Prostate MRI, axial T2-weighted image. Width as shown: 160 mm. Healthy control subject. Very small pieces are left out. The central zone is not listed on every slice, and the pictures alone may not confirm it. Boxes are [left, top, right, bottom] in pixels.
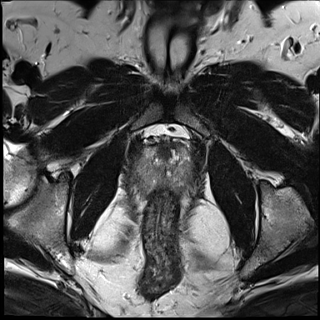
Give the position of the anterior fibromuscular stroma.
Box [152, 143, 176, 149].
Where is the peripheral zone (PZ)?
Box [137, 148, 161, 190]; box [171, 145, 193, 189].
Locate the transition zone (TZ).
Box [154, 148, 178, 173].